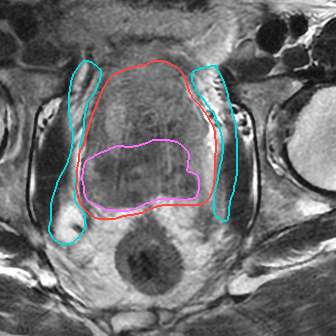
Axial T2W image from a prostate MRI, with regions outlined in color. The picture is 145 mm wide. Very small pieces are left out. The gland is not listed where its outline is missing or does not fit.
Outlined in cyan: the periprostatic fat. The red line outlines the prostate. The magenta line outlines a lesion in the posterior gland on both sides of the midline.
Level: mid-gland.